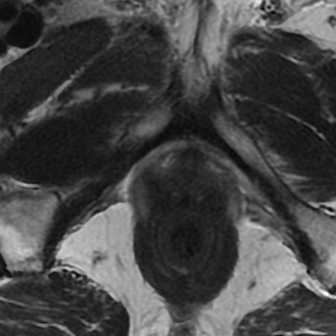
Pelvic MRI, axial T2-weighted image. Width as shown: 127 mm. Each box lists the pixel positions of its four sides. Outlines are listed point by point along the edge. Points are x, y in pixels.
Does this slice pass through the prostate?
No. The slice lies below the apex of the gland.